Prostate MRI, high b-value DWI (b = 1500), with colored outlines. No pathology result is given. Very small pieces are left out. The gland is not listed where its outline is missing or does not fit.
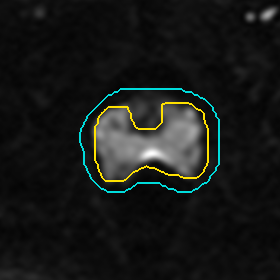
Outlined in cyan: the prostate gland. Yellow: a lesion in the gland on both sides of the midline.